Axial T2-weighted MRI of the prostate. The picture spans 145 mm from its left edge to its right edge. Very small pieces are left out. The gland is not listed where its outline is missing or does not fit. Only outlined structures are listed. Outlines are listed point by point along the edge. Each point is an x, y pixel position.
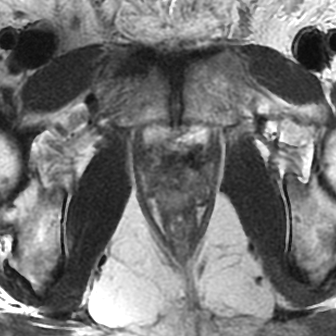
- Level: apex.
- Prostate gland: outline 170,150 206,152 217,166 214,207 180,222 158,219 146,199 149,171.
- Periprostatic fat: outline 184,121 201,121 215,126 217,145 167,147 152,155 147,154 141,142 144,126 170,126. It lies anterior to the gland. In the midline the fat in front of the gland is 10 mm thick.
- The lesion lies in the gland on both sides of the midline: outline 185,169 196,169 207,177 207,202 185,214 165,215 157,208 154,187 160,182 178,189 180,174. It measures 25 x 18 mm. It takes up about 45% of the gland's cross-section.